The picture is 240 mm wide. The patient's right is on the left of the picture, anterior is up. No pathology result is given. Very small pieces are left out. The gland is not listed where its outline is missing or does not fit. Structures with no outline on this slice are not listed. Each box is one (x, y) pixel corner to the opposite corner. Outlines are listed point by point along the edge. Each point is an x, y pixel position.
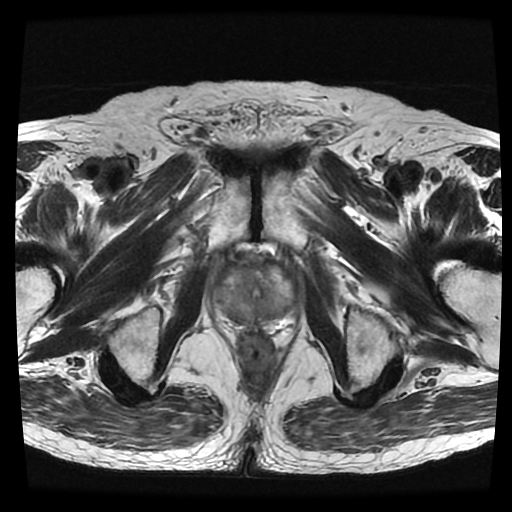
{"study": "Prostate MRI, axial T2-weighted image", "level": "apex", "prostate": "box (213, 261) to (298, 328)", "periprostatic adipose tissue": "outline 265,240 281,240 281,250 278,258 271,258 264,254 256,255 252,252 243,254 235,254 232,252 232,245 235,242 257,242; anterior to the gland; 0.1 times the gland's area", "lesion 1": "posterior gland on both sides of the midline, in 2 parts on this slice; outline 218,299 226,300 239,307 246,312 249,320 245,323 240,323 227,317 220,310 217,303; box (252, 290) to (287, 320); about 25% of the gland's cross-section", "lesion 2": "right anterior gland; box (215, 278) to (236, 299); 12 x 10 mm"}